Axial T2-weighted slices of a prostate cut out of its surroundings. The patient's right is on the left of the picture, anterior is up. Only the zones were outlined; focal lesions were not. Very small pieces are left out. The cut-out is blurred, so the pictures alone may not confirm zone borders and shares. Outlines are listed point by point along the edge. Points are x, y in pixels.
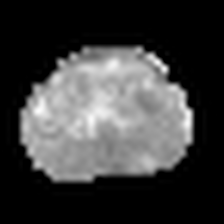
Picture 1. Peripheral zone: outline 176,86 186,92 192,110 193,137 186,155 172,169 149,176 56,182 34,168 21,143 20,116 30,98 33,117 48,132 75,145 113,145 152,132 167,117.
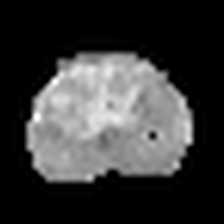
Picture 2. Position of the peripheral zone: outline 176,92 192,110 193,137 172,175 125,176 110,170 89,182 50,182 33,167 27,149 28,123 63,145 138,145 167,129.
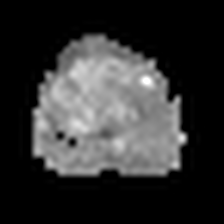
Picture 3. Position of the peripheral zone: outline 177,98 186,142 179,168 166,175 125,176 104,170 94,176 64,176 33,154 35,110 60,138 72,144 107,145 154,125.
- About 60% of the outlined gland is central gland.